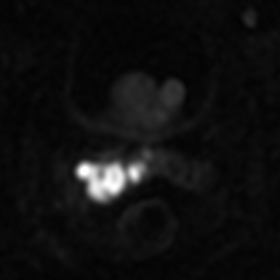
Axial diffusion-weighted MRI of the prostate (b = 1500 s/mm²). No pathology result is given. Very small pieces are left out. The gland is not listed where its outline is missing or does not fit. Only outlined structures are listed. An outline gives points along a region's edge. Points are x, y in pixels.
The lesion is in the prostate region, across the midline, at outline 76,158 134,161 148,165 149,177 137,191 117,198 108,207 90,204 72,183 72,162.